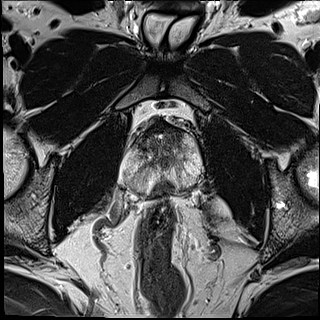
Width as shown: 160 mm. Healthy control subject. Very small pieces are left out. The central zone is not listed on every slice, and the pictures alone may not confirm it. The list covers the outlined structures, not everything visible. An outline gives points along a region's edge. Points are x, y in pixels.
Findings: Prostate MRI, axial T2-weighted image. The peripheral zone (PZ) is at outline 189,132 203,157 203,173 194,185 179,188 161,180 146,195 139,195 122,184 121,161 139,137 140,148 149,163 158,168 170,168 179,158 181,139. Position of the transition zone (TZ): outline 157,132 180,135 180,155 174,167 160,168 150,163 140,149 143,135. Anterior fibromuscular stroma (AFMS): outline 157,126 178,126 181,133 173,133 166,130 162,130 157,133 143,134 152,127. On this slice the prostate is 41 mm wide and 37 mm front to back. The peripheral zone has higher T2 signal than the transition zone.